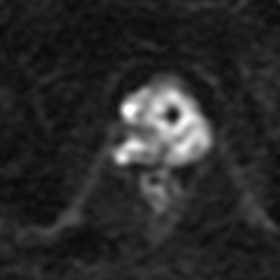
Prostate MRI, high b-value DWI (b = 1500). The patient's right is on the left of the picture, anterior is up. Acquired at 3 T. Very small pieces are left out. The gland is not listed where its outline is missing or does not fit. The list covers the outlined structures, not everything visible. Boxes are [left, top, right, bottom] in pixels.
Findings: Position of the prostate: box [94, 59, 224, 189]. The lesion is in the right side of the gland, at box [105, 77, 168, 178]. It occupies about 35% of the gland on this slice.